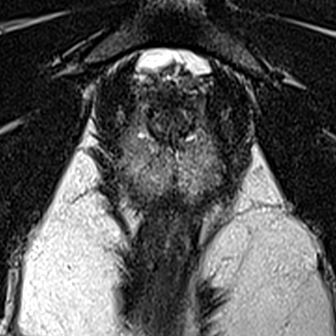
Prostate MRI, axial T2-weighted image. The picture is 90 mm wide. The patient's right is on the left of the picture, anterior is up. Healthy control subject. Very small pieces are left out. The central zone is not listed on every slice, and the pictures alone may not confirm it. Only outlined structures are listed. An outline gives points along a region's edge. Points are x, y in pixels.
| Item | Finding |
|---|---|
| Peripheral zone (PZ) | outline (137, 112) (175, 162) (202, 116) (222, 155) (222, 180) (211, 195) (190, 198) (176, 177) (174, 189) (161, 198) (147, 202) (131, 192) (125, 131) |
| Anterior fibromuscular stroma | outline (156, 95) (180, 95) (184, 102) (178, 106) (158, 106) (151, 101) |